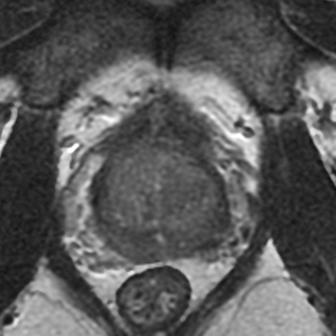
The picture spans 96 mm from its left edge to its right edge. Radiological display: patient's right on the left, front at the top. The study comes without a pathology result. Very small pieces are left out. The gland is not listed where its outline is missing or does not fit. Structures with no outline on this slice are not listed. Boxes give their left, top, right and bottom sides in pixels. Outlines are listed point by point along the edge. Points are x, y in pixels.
T2-weighted prostate MRI, transverse slice. The prostate is at box left=66, top=105, right=251, bottom=269. The periprostatic fat is at outline (131, 56) (164, 67) (207, 61) (240, 83) (268, 130) (263, 184) (256, 198) (250, 197) (245, 168) (222, 131) (184, 100) (153, 102) (126, 112) (61, 182) (54, 182) (55, 146) (73, 97) (102, 68). It lies anterior to and on both sides of the gland. The lesion lies in the left side of the gland: box left=155, top=161, right=233, bottom=251. Size on this slice: 26 x 22 mm. It is mildly hypointense to the adjacent prostate tissue.